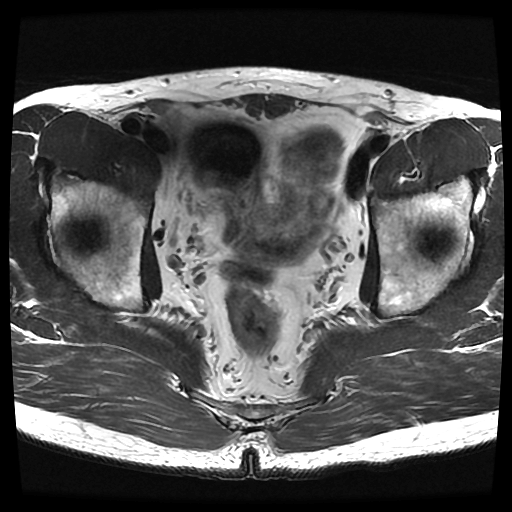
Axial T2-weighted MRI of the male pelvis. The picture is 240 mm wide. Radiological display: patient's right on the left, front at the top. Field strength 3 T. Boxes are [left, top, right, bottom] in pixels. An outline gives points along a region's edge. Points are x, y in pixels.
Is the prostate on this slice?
No. The slice is superior to the prostate base.